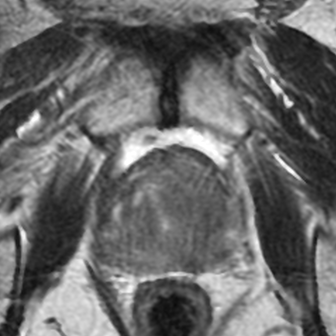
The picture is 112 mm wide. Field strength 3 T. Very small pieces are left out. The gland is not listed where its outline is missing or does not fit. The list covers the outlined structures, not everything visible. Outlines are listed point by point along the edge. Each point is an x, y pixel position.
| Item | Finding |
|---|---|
| Study | Axial T2W image from a prostate MRI |
| Level | mid-gland |
| Prostate | outline 176,143 200,148 240,184 256,247 250,274 215,283 126,279 90,256 86,233 101,188 141,155 |
| Periprostatic fat | outline 141,117 148,117 159,128 176,124 201,125 238,142 248,159 251,191 208,154 195,146 182,146 177,142 153,146 107,173 108,154 117,132; anterior to the gland, on both sides of the midline |
| Lesion | left side of the gland; outline 205,189 231,201 235,259 221,272 186,276 173,269 173,248 190,199; 31 x 20 mm; mildly hypointense to the adjacent tissue |